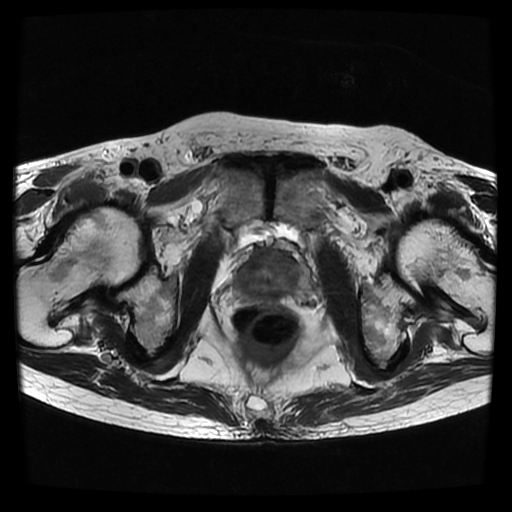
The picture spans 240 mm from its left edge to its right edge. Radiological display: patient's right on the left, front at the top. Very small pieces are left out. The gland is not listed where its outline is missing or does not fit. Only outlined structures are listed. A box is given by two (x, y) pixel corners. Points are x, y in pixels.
- Axial T2-weighted MRI of the prostate.
- Position of the prostate gland: box (235, 246)-(299, 298).
- The periprostatic adipose tissue is at (261, 229). It is outlined anterior to and on both sides of the prostate. In the midline the fat in front of the gland is 11 mm thick.
- The lesion is in the left anterior gland, crossing the midline, in 2 parts on this slice, at box (245, 261)-(263, 274); box (260, 251)-(294, 276). It occupies about 30% of the gland on this slice.
- The gland measures 30 mm transverse by 24 mm anteroposterior on this slice.